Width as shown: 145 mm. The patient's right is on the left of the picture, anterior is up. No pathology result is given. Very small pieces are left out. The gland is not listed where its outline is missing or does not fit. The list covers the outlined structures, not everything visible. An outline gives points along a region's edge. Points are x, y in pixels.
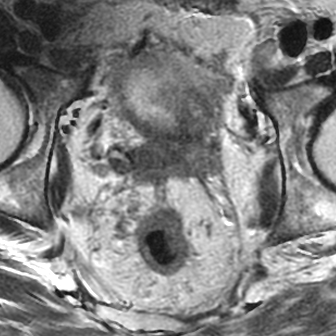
{"study": "T2-weighted prostate MRI, transverse slice", "lesion": "prostate region, across the midline; outline 188,134 206,136 220,147 226,156 222,175 157,183 138,179 125,164 134,143; 43 x 20 mm"}